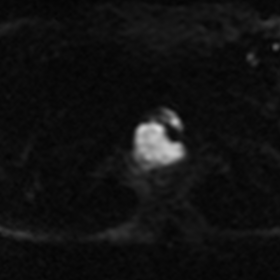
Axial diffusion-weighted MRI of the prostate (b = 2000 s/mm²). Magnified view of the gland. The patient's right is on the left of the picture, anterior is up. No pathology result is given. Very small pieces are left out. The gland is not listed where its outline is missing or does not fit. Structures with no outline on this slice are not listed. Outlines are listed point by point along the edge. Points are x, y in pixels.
{"prostate": "outline 163,94 185,97 200,114 200,147 195,159 176,171 138,176 125,159 123,139 139,112", "lesion": "gland on both sides of the midline, in 2 parts on this slice; outline 147,118 155,118 167,125 170,135 179,137 186,144 186,154 180,160 167,164 149,164 137,154 132,147 132,140 137,125; outline 170,104 176,104 183,113 186,128 182,132 176,132 167,119 167,107; about 45% of the gland's cross-section; markedly hyperintense to the adjacent tissue"}